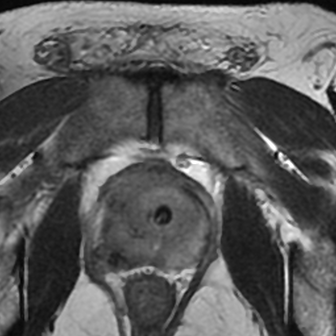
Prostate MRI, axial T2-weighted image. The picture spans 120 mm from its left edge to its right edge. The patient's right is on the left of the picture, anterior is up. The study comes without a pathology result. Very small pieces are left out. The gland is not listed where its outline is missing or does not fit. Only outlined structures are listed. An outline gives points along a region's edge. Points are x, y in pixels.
{"level": "mid-gland", "prostate gland": "outline 147,157 168,159 210,186 220,206 216,243 193,273 92,286 79,254 85,205 109,177", "central gland": "outline 160,171 178,176 202,210 201,228 185,248 165,246 129,220 131,199", "periprostatic adipose tissue": "outline 126,131 150,143 183,139 204,149 230,176 223,206 204,181 167,160 148,158 110,177 78,210 78,178 86,161 109,136; anterior to and on both sides of the gland; 6 mm thick in the anterior midline; 0.3 times the gland's area", "lesion": "right posterior peripheral zone; outline 114,197 124,200 125,224 154,240 161,257 147,269 97,277 90,273 86,251 101,235 103,207; 29 x 25 mm; about 25% of the gland's cross-section; mildly hypointense to the adjacent tissue", "gland size": "50 x 45 mm (transverse x anteroposterior)"}